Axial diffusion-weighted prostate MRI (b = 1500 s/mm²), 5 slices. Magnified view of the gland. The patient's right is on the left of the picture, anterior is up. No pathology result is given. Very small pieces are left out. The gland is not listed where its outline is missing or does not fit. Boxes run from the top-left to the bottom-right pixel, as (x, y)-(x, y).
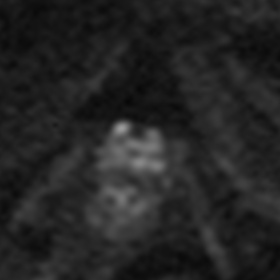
Picture 1. Prostate gland: box (81, 95)-(185, 191). The lesion lies in the right anterior gland: box (97, 111)-(137, 147).
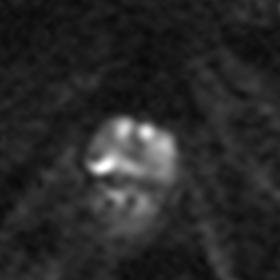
Picture 2. Position of the prostate gland: box (69, 103)-(189, 191). The lesion (right side of the gland, crossing the midline): box (85, 111)-(161, 179).
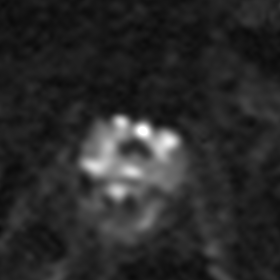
Picture 3. Prostate gland: box (73, 95)-(201, 203). The lesion (anterior gland on both sides of the midline): box (97, 107)-(189, 159).
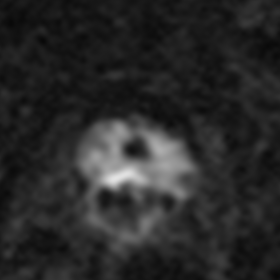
Picture 4. Position of the prostate gland: box (65, 107)-(201, 203).
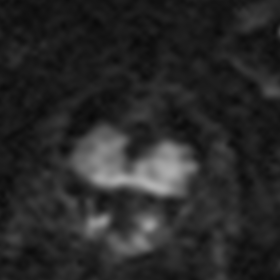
Picture 5. Position of the prostate gland: box (65, 111)-(205, 203).
The lesion is in the gland on both sides of the midline, on pictures 1 to 3, largest on picture 2; hyperintense to the adjacent tissue on picture 2.